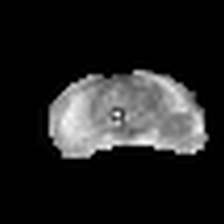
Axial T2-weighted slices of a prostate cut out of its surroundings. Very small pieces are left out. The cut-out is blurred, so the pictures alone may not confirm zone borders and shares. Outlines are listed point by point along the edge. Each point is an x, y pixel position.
Picture 1. The peripheral zone is at outline 146,70 170,75 196,93 208,135 204,148 194,154 177,154 151,146 115,146 98,150 90,158 63,158 49,135 49,106 70,84 88,75 103,76 103,86 91,99 91,121 107,133 139,133 170,115 170,93 160,83 135,72.
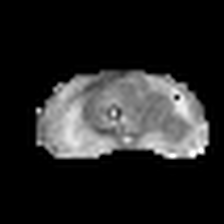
Picture 2. The peripheral zone is at outline 79,74 90,76 78,98 87,122 94,133 115,142 139,142 164,133 179,118 179,98 160,76 170,75 186,83 204,105 209,125 204,153 195,158 164,158 151,150 115,150 98,158 55,158 37,144 37,109 44,106 59,83.
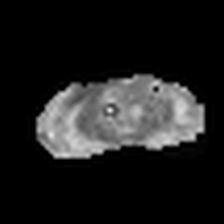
Picture 3. Position of the peripheral zone: outline 139,74 178,83 204,105 204,132 198,134 195,141 165,146 160,150 124,145 118,150 107,150 90,158 55,158 37,140 38,116 58,92 72,83 82,84 74,100 74,120 85,133 118,142 135,142 151,133 156,125 166,122 171,103 152,83 138,82 135,76.
The gland's cross-section is largest on picture 2. The central gland accounts for about 40% of the outlined gland volume.